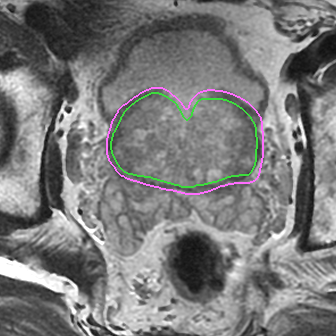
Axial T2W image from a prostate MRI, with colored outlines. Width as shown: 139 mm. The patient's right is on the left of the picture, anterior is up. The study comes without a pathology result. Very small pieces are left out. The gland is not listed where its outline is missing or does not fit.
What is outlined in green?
The central gland.
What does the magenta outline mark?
The prostate.
The slice passes through the prostate at the base.